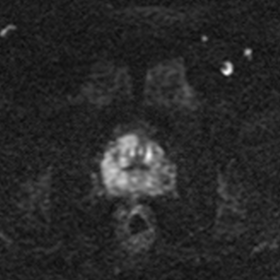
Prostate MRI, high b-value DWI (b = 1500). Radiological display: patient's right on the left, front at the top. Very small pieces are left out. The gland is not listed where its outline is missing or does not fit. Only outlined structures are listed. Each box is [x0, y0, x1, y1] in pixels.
The prostate is at box [94, 119, 176, 203]. The lesion (right posterior gland): box [102, 153, 133, 196]. It is hyperintense to the adjacent prostate tissue.